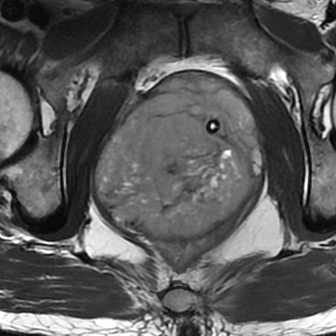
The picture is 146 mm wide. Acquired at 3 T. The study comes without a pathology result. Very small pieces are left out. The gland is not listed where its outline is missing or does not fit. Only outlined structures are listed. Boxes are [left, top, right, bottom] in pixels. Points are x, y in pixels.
Findings: T2-weighted prostate MRI, transverse slice. This slice is at the mid-gland. The prostate gland is at box [93, 74, 270, 266]. Position of the periprostatic adipose tissue: (163, 67). It is outlined anterior to the prostate. In the midline the fat in front of the gland is 8 mm thick. Fat-to-gland area ratio on this slice: about 0.1. The lesion lies in the gland on both sides of the midline: box [100, 88, 266, 234]. It measures 75 x 62 mm. It occupies about 70% of the gland on this slice.